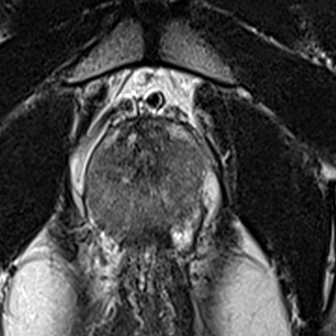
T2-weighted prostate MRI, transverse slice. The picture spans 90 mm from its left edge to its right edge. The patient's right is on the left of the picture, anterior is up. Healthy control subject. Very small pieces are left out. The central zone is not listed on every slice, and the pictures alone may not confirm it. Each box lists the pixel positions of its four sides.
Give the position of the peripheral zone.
Box left=89, top=133, right=134, bottom=236; box left=158, top=131, right=203, bottom=226.
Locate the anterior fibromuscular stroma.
Box left=125, top=120, right=166, bottom=135.
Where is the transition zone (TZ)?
Box left=117, top=135, right=171, bottom=191.